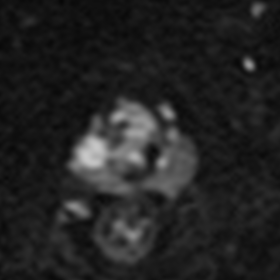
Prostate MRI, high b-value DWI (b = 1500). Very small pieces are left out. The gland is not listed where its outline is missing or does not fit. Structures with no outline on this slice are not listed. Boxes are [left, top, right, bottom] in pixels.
The prostate gland is at box [63, 98, 203, 204]. The lesion lies in the right side of the gland, crossing the midline: box [73, 101, 159, 190]. It occupies about 45% of the gland on this slice. It is hyperintense to the adjacent prostate tissue.